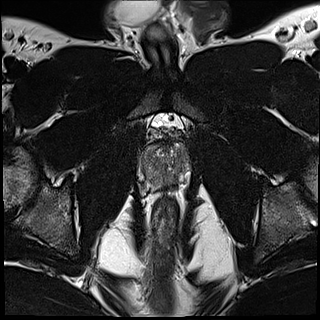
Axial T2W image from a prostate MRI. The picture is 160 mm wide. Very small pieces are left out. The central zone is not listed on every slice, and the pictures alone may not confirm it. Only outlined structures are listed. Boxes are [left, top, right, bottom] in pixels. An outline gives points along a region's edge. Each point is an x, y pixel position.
Position of the peripheral zone (PZ): outline 152,143 157,143 158,146 153,154 152,162 162,171 167,171 174,165 177,160 175,145 181,144 183,146 188,155 188,166 185,175 179,181 169,186 154,186 150,181 144,170 144,164 146,149. Position of the transition zone: box [153, 146, 177, 170]. The anterior fibromuscular stroma (AFMS) is at box [155, 141, 175, 146]. On this slice the prostate is 22 mm wide and 23 mm front to back. About 30% of the gland's area here is transition zone.